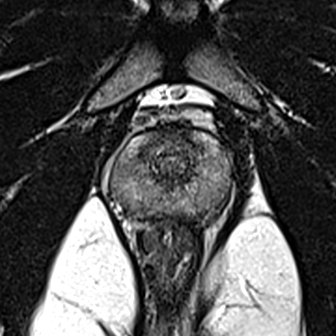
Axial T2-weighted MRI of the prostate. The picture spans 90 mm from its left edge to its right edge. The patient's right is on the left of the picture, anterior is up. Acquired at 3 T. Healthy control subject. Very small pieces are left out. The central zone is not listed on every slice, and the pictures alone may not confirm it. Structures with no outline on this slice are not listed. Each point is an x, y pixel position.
Position of the peripheral zone (PZ): (137, 194). Position of the transition zone: (167, 159). Position of the anterior fibromuscular stroma: (161, 129). The peripheral zone has higher T2 signal than the transition zone.